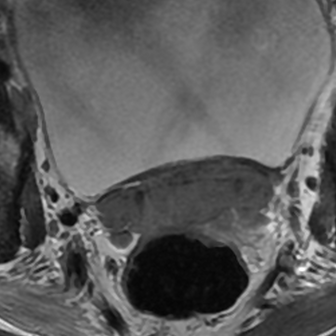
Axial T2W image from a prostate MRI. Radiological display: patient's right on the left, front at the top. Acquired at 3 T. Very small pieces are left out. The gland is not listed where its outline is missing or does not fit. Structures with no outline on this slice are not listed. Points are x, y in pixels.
{"lesion": "prostate region, across the midline; (171, 202)"}